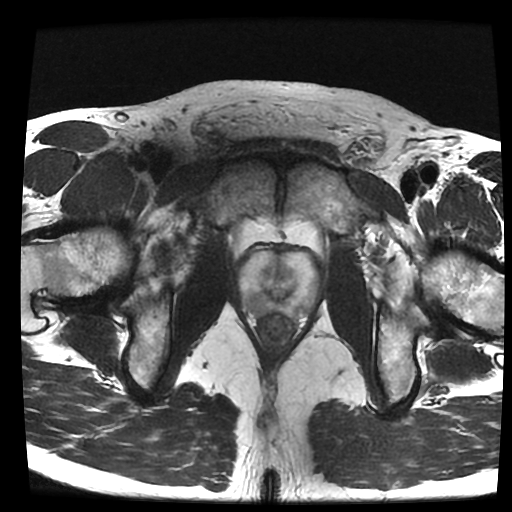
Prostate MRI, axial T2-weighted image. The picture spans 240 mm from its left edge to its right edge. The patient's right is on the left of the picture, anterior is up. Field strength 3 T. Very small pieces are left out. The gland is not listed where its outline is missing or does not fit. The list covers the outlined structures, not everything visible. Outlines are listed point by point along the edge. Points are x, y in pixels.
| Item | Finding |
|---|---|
| Level | mid-gland |
| Prostate | outline 268,243 317,254 323,286 310,316 291,321 281,315 246,317 240,311 237,267 249,250 |
| Central gland | outline 277,255 291,262 299,279 297,292 284,303 268,298 260,282 264,263 |
| Periprostatic adipose tissue | outline 296,211 308,211 325,224 329,234 326,263 321,263 319,255 311,248 291,243 254,244 228,263 226,237 236,217 257,213 278,219; anterior to the gland |
| Lesion | right posterior peripheral zone; outline 258,289 266,296 270,308 263,312 249,312 244,308 242,298; 13 x 10 mm; mildly hypointense to the adjacent tissue |
| Gland size | 40 x 36 mm (transverse x anteroposterior) |